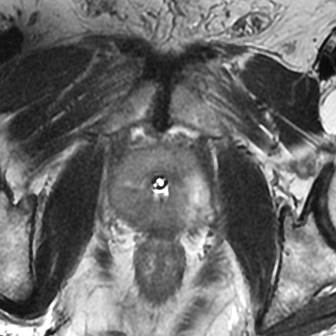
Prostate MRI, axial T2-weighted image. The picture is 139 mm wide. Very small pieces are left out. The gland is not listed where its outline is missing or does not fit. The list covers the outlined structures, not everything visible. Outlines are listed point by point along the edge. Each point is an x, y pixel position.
Prostate gland: outline (154, 139) (180, 141) (204, 160) (212, 200) (199, 226) (144, 238) (110, 210) (104, 178) (118, 152). The periprostatic fat appears in 2 pieces: outline (131, 125) (142, 125) (147, 131) (147, 136) (132, 144) (125, 144) (125, 133); outline (176, 121) (195, 128) (199, 132) (199, 142) (190, 143) (172, 137) (159, 140) (159, 133). It is outlined anterior to the prostate. Fat-to-gland area ratio on this slice: about 0.1. The lesion lies in the right side of the gland, crossing the midline: outline (158, 143) (185, 150) (196, 161) (197, 171) (188, 178) (176, 180) (179, 175) (176, 165) (158, 162) (143, 173) (141, 180) (145, 193) (168, 217) (167, 228) (153, 233) (135, 227) (117, 210) (110, 192) (110, 178) (122, 155). It measures 38 x 32 mm. It takes up about 45% of the gland's cross-section.